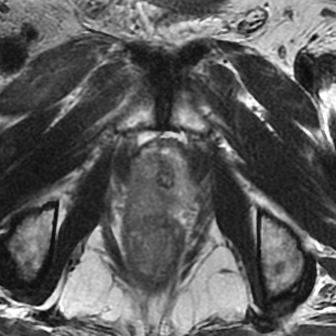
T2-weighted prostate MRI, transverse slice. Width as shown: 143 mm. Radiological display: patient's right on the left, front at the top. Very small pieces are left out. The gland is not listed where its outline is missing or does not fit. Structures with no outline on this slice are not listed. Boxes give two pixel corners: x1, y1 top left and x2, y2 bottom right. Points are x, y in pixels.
{"level": "apex", "prostate": "box x1=120 y1=148 x2=188 y2=229", "periprostatic fat": "(138, 146); anterior to the gland", "lesion": "right posterior gland; box x1=122 y1=178 x2=163 y2=227; 21 x 17 mm; about 35% of the gland's cross-section"}